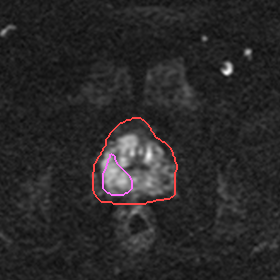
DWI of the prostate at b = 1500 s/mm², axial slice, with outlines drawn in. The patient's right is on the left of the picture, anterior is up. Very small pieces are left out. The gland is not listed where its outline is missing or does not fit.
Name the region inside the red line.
The prostate.
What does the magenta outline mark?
A lesion in the right posterior gland.
Relative to the tissue around it, the lesion is hyperintense.